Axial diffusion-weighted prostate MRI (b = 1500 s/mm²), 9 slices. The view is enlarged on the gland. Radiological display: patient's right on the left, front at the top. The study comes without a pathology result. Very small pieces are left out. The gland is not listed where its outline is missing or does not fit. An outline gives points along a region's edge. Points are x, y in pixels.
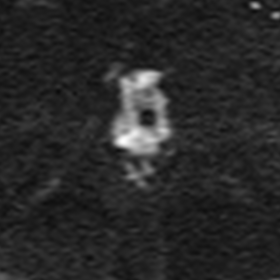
Picture 1. The prostate gland is at outline (138, 62) (160, 66) (169, 75) (177, 99) (173, 158) (148, 172) (114, 168) (100, 150) (110, 80) (118, 69).
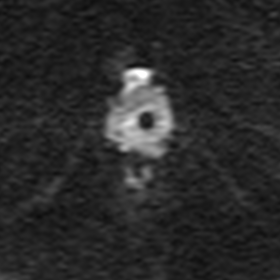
Picture 2. Prostate gland: outline (131, 59) (159, 62) (183, 93) (183, 138) (176, 161) (165, 172) (117, 168) (100, 150) (100, 90) (110, 73).
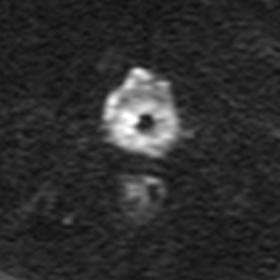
Picture 3. Position of the prostate gland: outline (121, 59) (156, 59) (186, 86) (190, 134) (186, 155) (176, 165) (128, 169) (104, 158) (97, 144) (97, 106) (110, 70).
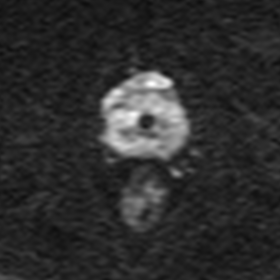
Picture 4. The prostate gland is at outline (149, 55) (176, 59) (200, 97) (200, 160) (189, 175) (175, 179) (114, 178) (98, 172) (87, 158) (87, 103) (104, 79).
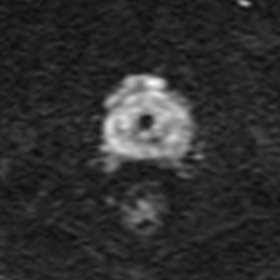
Picture 5. Prostate gland: outline (135, 62) (173, 69) (203, 106) (207, 155) (202, 162) (166, 175) (105, 175) (94, 168) (90, 123) (97, 96) (110, 76).
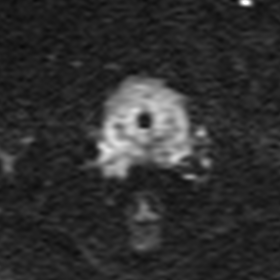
Picture 6. Position of the prostate gland: outline (126, 65) (141, 65) (185, 82) (196, 92) (203, 154) (193, 168) (132, 172) (124, 182) (99, 182) (84, 171) (80, 153) (87, 141) (87, 120) (97, 111) (97, 90). Lesion 1 (right posterior gland): outline (100, 135) (131, 135) (143, 139) (147, 145) (146, 161) (121, 172) (100, 171) (93, 158) (94, 142).
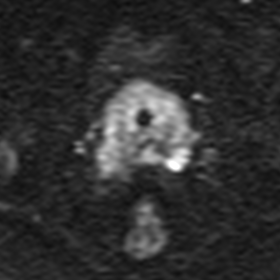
Picture 7. Position of the prostate gland: outline (129, 65) (151, 65) (183, 79) (206, 112) (210, 164) (203, 181) (182, 195) (162, 192) (151, 182) (139, 182) (121, 192) (99, 192) (80, 177) (80, 130) (90, 103) (105, 82). Lesion 1 lies in the right posterior gland: outline (106, 125) (116, 126) (127, 149) (127, 169) (115, 179) (97, 178) (93, 171) (93, 142). Lesion 2 lies in the left posterior gland: outline (177, 139) (189, 139) (193, 143) (193, 168) (183, 178) (164, 178) (160, 174) (160, 153).
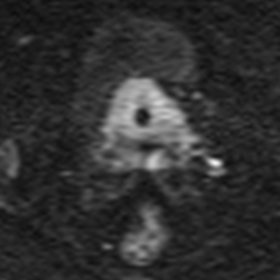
Picture 8. Position of the prostate gland: outline (126, 65) (148, 65) (183, 93) (207, 139) (207, 159) (199, 168) (169, 175) (108, 175) (94, 165) (93, 126) (100, 90).
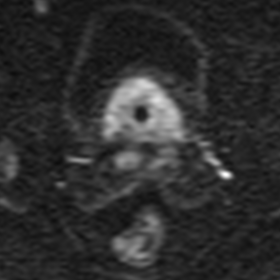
Picture 9. The prostate gland is at outline (134, 66) (163, 69) (172, 78) (190, 120) (190, 144) (178, 152) (112, 162) (101, 158) (90, 144) (93, 102) (118, 72).
- The gland's cross-section is largest on picture 7.
- Lesion 1: right posterior gland, outlined on pictures 6 to 7.
- Lesion 2: left posterior gland, outlined on picture 7; hyperintense to the adjacent tissue.